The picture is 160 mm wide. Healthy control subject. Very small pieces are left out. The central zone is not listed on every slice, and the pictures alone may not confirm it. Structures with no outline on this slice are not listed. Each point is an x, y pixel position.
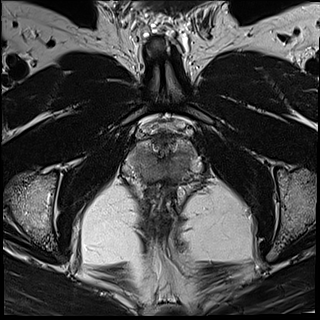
Prostate MRI, axial T2-weighted image. Peripheral zone (PZ): (141, 155). Position of the anterior fibromuscular stroma: (161, 137).